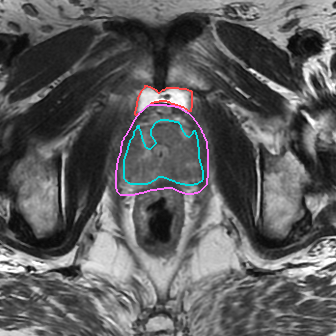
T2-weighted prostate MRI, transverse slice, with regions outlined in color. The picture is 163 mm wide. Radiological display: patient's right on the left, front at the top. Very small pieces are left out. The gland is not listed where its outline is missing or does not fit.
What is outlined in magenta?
The prostate.
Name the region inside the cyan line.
A lesion in the gland on both sides of the midline.
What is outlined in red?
The periprostatic fat.
This slice is at the apex. The gland measures 44 mm transverse by 43 mm anteroposterior on this slice.